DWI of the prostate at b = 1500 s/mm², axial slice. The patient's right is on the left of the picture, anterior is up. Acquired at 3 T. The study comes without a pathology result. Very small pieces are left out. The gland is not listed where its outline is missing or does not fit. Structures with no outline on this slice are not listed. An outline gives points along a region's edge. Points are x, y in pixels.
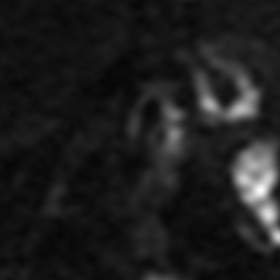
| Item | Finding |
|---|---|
| Prostate gland | outline (152, 79) (175, 93) (188, 127) (188, 145) (169, 172) (146, 162) (129, 132) (129, 110) |
| Lesion | none outlined |